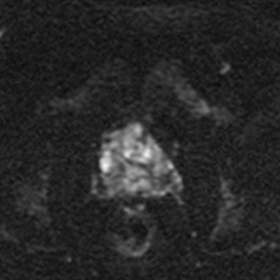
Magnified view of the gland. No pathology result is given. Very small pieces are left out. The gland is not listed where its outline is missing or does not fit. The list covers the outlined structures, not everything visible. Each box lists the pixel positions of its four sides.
Axial diffusion-weighted MRI of the prostate (b = 1500 s/mm²). The prostate gland is at box left=85, top=119, right=189, bottom=211. The lesion (right anterior gland, crossing the midline): box left=99, top=128, right=167, bottom=176. It occupies about 30% of the gland on this slice. Relative to the tissue around it, it is hyperintense.